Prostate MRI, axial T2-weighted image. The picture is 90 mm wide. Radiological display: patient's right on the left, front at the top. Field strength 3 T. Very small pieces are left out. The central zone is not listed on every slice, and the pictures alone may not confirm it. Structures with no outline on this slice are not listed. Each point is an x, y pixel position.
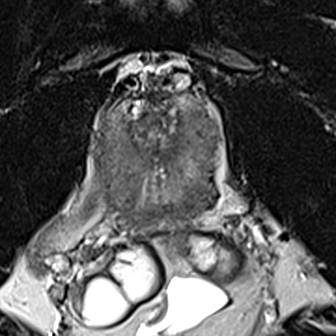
Findings: Peripheral zone (PZ): right part (126, 175); left part (192, 182). Transition zone (TZ): (155, 126). Position of the anterior fibromuscular stroma: (166, 94). About 20% of the gland's area here is transition zone.